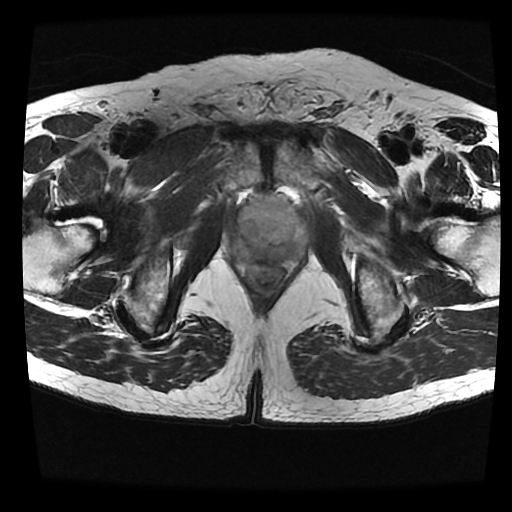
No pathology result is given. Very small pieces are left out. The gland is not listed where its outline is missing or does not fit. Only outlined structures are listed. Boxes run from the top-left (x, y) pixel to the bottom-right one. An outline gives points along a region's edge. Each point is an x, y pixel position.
Axial T2-weighted MRI of the prostate. The prostate is at box (228, 191) to (316, 272). Periprostatic fat, in 2 parts: outline 252,181 259,182 258,189 247,196 239,206 234,206 234,193 236,188; outline 281,182 295,183 304,191 304,207 298,205 296,199 288,191 275,189 275,186. It is outlined anterior to the prostate. The lesion lies in the posterior gland on both sides of the midline: box (232, 218) to (311, 269). It occupies about 40% of the gland on this slice. Relative to the tissue around it, it is mildly hypointense.